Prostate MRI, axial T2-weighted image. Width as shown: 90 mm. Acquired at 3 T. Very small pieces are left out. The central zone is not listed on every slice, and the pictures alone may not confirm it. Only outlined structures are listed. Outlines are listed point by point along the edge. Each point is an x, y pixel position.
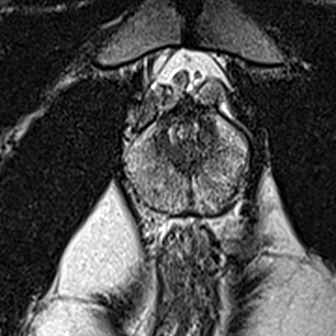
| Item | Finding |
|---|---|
| Peripheral zone | right outline 159,120 167,120 163,150 189,182 186,202 174,214 144,199 130,180 130,154; left outline 215,114 247,143 245,175 222,207 195,189 219,153 219,127 |
| Transition zone (TZ) | outline 191,110 210,112 219,123 217,154 197,176 183,174 161,149 165,127 |
| Anterior fibromuscular stroma (AFMS) | outline 183,106 201,106 206,111 195,109 187,111 184,115 168,115 173,109 |
| Gland size | 31 x 29 mm (transverse x anteroposterior) |
| Peripheral zone signal | hyperintense to the transition zone |